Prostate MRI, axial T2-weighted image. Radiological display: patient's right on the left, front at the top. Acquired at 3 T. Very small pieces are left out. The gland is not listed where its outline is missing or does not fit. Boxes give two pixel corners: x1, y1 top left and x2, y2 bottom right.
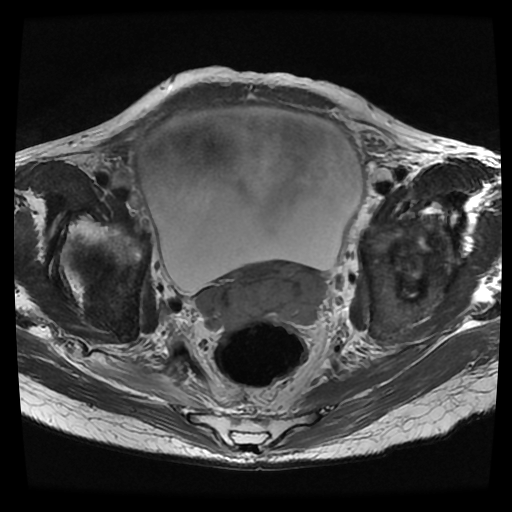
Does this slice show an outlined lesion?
Yes, one.
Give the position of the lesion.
Box x1=199 y1=269 x2=323 y2=326.
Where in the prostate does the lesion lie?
In the prostate region, across the midline.